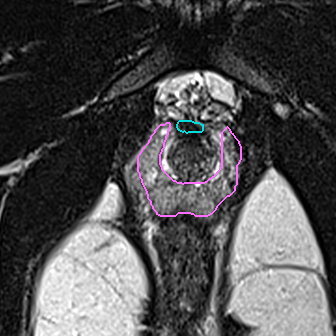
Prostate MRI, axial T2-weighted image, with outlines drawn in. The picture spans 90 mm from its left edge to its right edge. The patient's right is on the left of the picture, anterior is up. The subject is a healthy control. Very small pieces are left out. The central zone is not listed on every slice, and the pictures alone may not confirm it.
- Cyan: the anterior fibromuscular stroma (AFMS).
- Magenta: the peripheral zone (PZ).